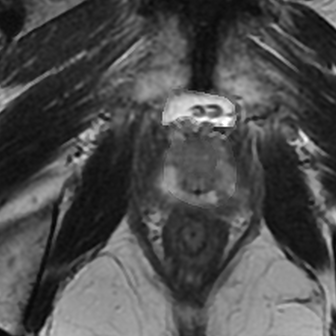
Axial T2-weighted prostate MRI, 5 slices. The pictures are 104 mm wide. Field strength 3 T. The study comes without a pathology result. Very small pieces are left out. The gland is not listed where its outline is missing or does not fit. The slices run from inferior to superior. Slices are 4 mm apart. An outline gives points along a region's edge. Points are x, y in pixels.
Picture 1, apex. Prostate: outline 181,119 233,140 240,184 225,208 200,212 166,193 160,161. Lesion 1 lies in the gland on both sides of the midline: outline 187,135 205,136 218,148 215,176 193,178 183,171 178,151.
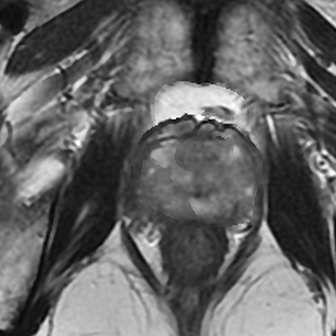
Picture 2, mid-gland. Prostate: outline 183,112 236,121 262,148 265,175 252,225 189,231 133,207 128,165 137,137. Lesion 1 is in the right side of the gland, crossing the midline, in 2 parts on this slice, at outline 141,159 152,159 170,170 199,214 197,228 165,218 146,206 138,190; outline 196,133 217,133 230,139 235,144 234,165 222,171 208,169 195,174 178,169 173,161 176,144.
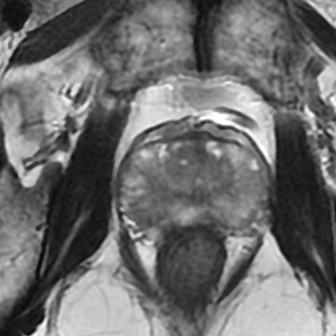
Picture 3, mid-gland. The prostate is at outline 176,117 224,121 257,139 274,199 255,229 157,241 122,229 116,183 124,155 142,131. Lesion 1 is in the anterior central gland on both sides of the midline, in 2 parts on this slice, at outline 182,147 203,154 203,171 188,189 173,189 167,183 164,168 168,158; outline 220,150 230,158 232,176 225,186 214,187 214,166.
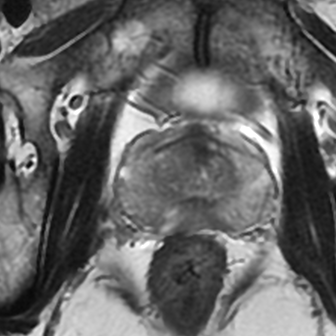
Picture 4, mid-gland. The prostate is at outline 197,121 234,125 267,156 276,179 271,218 246,231 203,233 155,233 131,224 120,207 117,172 132,138 145,128. Lesion 1 lies in the anterior central gland on both sides of the midline, in 2 parts on this slice: outline 175,145 191,145 194,148 193,162 177,180 158,180 155,177 156,165 164,153; outline 210,151 220,154 229,163 229,181 222,192 211,189 206,175 205,156.
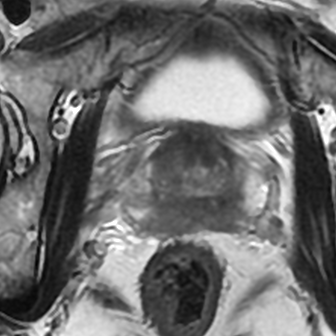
Picture 5, base. The prostate is at outline 172,126 227,138 250,155 262,180 262,205 250,226 163,237 131,224 133,169. Lesion 2 (prostate region, across the midline): outline 222,195 248,204 241,222 188,232 149,221 149,212 158,206 205,203.
The gland measures 48 x 38 x 20 mm (transverse x anteroposterior x craniocaudal), with an outlined volume of about 23 mL. Lesion 1 is in the gland on both sides of the midline, apex to mid-gland, on pictures 1 to 4, largest on picture 2, about 3.6 mL. Lesion 2 is in the prostate region, across the midline, base, on picture 5 (30 x 10 mm), about 0.9 mL; mildly hypointense to the adjacent tissue. Outlined periprostatic adipose tissue: about 11 mL, or 0.5 times the gland's volume.